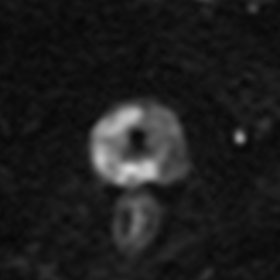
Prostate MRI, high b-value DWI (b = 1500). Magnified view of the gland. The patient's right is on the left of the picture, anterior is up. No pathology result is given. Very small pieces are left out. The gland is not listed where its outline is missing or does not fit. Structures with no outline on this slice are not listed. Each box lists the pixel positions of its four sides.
{"prostate gland": "box left=82, top=95, right=191, bottom=190", "lesion": "right side of the gland, crossing the midline; box left=92, top=102, right=161, bottom=183; about 35% of the gland's cross-section; markedly hyperintense to the adjacent tissue"}